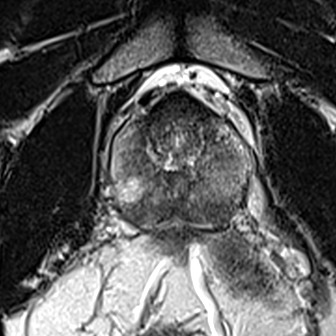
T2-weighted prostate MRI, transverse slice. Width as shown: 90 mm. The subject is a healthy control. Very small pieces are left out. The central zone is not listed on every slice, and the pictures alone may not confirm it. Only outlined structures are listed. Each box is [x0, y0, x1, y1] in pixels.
The peripheral zone lies on both sides: on the right at box [115, 119, 165, 222]; on the left at box [191, 121, 247, 224]. Position of the transition zone: box [150, 123, 214, 175]. Position of the anterior fibromuscular stroma (AFMS): box [148, 102, 210, 117].